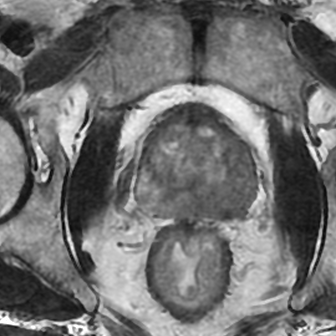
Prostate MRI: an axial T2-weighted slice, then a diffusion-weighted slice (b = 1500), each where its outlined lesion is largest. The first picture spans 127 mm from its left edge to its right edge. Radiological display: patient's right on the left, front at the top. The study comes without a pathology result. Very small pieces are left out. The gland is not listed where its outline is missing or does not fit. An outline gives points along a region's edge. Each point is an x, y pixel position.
T2: lesion at outline (226, 135) (238, 138) (256, 162) (257, 191) (245, 211) (230, 218) (157, 216) (152, 206) (159, 200) (222, 178).
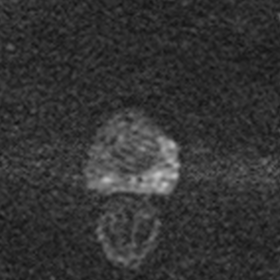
DWI: lesion at outline (158, 134) (165, 134) (177, 148) (181, 177) (176, 188) (157, 195) (136, 191) (103, 191) (95, 185) (95, 175) (109, 171) (130, 171) (150, 163) (156, 152).
The lesion outlined on T2 is in the left posterior gland, crossing the midline and measures 43 x 26 mm. The lesion outlined on DWI is in the left posterior gland, crossing the midline. Signal: mildly hypointense on T2, hyperintense on DWI.